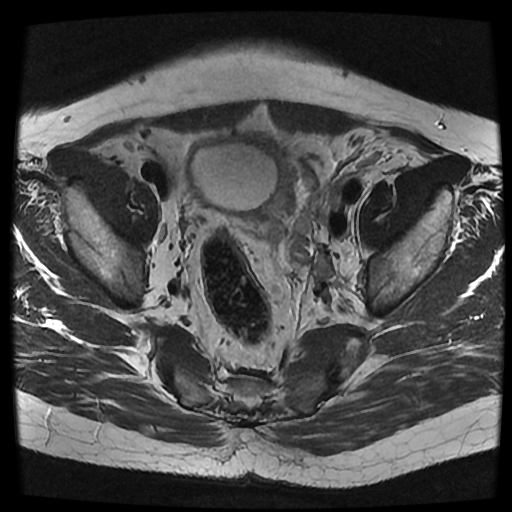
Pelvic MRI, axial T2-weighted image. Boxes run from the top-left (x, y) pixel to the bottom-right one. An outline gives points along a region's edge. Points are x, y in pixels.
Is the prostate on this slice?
This slice does not pass through the prostate. The slice lies above the base of the gland.